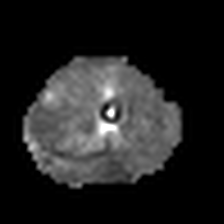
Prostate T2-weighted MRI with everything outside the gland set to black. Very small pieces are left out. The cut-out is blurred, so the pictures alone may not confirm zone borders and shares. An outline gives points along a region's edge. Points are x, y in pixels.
Picture 1. The peripheral zone is at outline (173, 102) (182, 109) (182, 140) (162, 169) (135, 183) (90, 183) (80, 188) (57, 183) (37, 168) (23, 138) (23, 120) (35, 103) (37, 139) (58, 156) (102, 156) (147, 147) (167, 128).
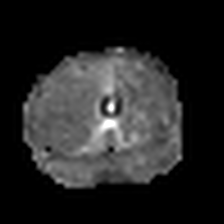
Picture 2. Position of the peripheral zone: outline (180, 104) (182, 158) (167, 174) (157, 175) (149, 183) (104, 183) (93, 188) (67, 188) (37, 168) (32, 150) (24, 141) (25, 135) (58, 156) (97, 156) (118, 147) (152, 147) (162, 142) (177, 123).
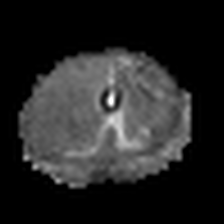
Picture 3. Peripheral zone: outline (183, 90) (191, 95) (191, 140) (182, 150) (181, 159) (170, 162) (168, 168) (158, 174) (148, 175) (135, 183) (107, 180) (84, 188) (71, 188) (55, 182) (24, 159) (23, 141) (19, 136) (20, 113) (23, 126) (32, 135) (33, 145) (44, 156) (60, 161) (77, 161) (93, 156) (105, 147) (117, 148) (130, 156) (138, 156) (147, 148) (158, 146) (167, 137) (169, 130) (177, 122).
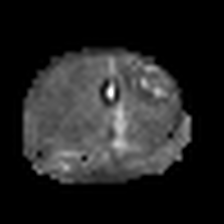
Picture 4. Position of the peripheral zone: outline (185, 112) (191, 118) (191, 140) (182, 150) (181, 159) (162, 174) (148, 174) (126, 183) (61, 183) (37, 173) (23, 152) (24, 144) (30, 143) (40, 156) (77, 156) (87, 161) (122, 161) (143, 156) (172, 136) (178, 117).
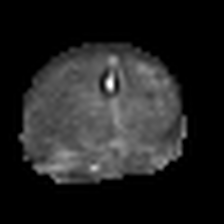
Picture 5. Position of the peripheral zone: outline (179, 116) (186, 117) (186, 137) (176, 160) (153, 174) (130, 174) (99, 183) (57, 183) (48, 175) (37, 173) (24, 159) (23, 145) (19, 141) (21, 135) (44, 156) (135, 152) (162, 142).
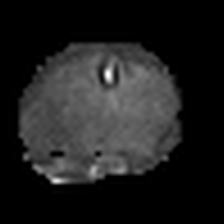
Picture 6. Peripheral zone: outline (179, 122) (181, 142) (167, 160) (144, 174) (112, 174) (94, 183) (52, 183) (24, 159) (25, 153) (29, 156) (97, 156) (102, 152) (135, 152) (162, 142).
- The central gland accounts for about 75% of the outlined gland volume.